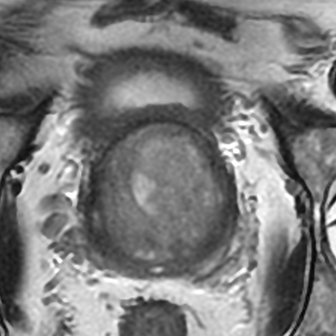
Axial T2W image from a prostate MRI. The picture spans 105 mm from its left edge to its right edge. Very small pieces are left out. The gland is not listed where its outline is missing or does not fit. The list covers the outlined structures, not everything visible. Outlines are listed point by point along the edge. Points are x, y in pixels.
- This slice is at the mid-gland.
- Prostate: outline (155, 116) (201, 127) (225, 152) (245, 195) (245, 246) (217, 282) (132, 279) (91, 262) (74, 237) (71, 210) (82, 170) (111, 137).
- Position of the central gland: outline (151, 124) (194, 130) (224, 169) (234, 221) (223, 245) (186, 257) (127, 260) (92, 235) (89, 210) (105, 153).
- No lesion is outlined on this slice.
- On this slice the prostate is 54 mm wide and 52 mm front to back.